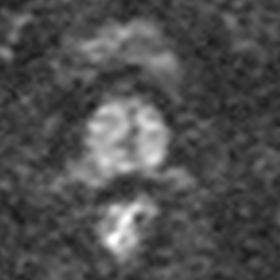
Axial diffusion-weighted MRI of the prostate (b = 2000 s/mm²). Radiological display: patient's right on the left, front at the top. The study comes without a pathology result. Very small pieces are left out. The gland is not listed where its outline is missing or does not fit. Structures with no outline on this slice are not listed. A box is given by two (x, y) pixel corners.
Findings: Prostate gland: box (83, 88)-(180, 189). This slice has no outlined lesion.